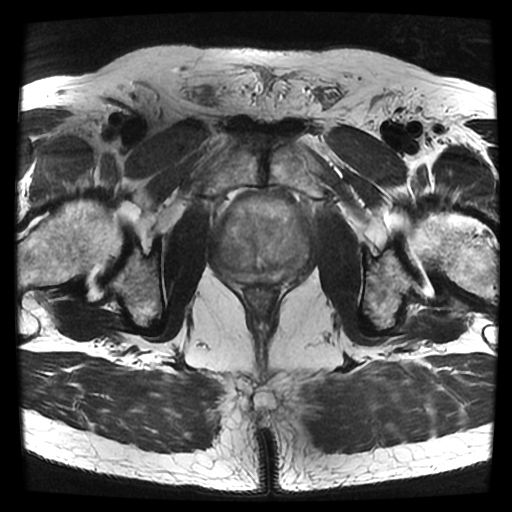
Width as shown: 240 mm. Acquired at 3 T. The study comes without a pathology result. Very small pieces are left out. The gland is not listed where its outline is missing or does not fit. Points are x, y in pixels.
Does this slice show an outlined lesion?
Yes, one.
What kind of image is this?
T2-weighted prostate MRI, transverse slice.
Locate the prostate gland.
(266, 235).
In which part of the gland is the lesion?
In the right posterior central gland.
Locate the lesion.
(252, 265).
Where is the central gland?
(259, 235).
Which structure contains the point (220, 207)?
The periprostatic fat.